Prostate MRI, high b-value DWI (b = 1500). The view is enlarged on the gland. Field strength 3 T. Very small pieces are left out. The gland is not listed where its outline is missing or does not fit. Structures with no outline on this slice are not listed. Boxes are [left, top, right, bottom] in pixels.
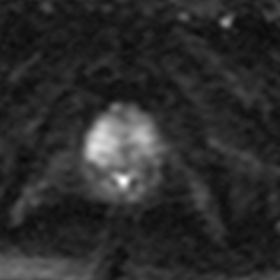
Findings: The prostate is at box [76, 96, 174, 195]. No lesion is outlined on this slice.